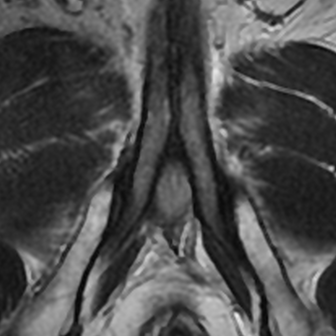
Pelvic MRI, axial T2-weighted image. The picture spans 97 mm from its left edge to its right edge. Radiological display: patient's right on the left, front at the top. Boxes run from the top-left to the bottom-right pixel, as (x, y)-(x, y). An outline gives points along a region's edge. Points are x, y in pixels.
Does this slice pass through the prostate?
No. The slice is inferior to the prostate apex.